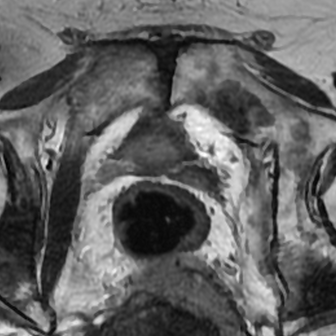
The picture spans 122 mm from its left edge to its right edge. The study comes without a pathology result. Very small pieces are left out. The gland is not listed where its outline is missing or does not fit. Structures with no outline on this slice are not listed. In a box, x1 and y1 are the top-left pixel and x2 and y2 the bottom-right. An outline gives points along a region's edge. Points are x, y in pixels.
Findings: Axial T2W image from a prostate MRI. Position of the prostate gland: outline 159,107 173,111 196,148 222,170 239,194 234,205 194,200 155,180 111,169 123,135. Periprostatic adipose tissue, in 2 parts: (100, 148); (218, 139). It is outlined on both sides of the prostate. The lesion is in the left posterior gland, at box x1=173 y1=159 x2=225 y2=200. Size on this slice: 22 x 13 mm.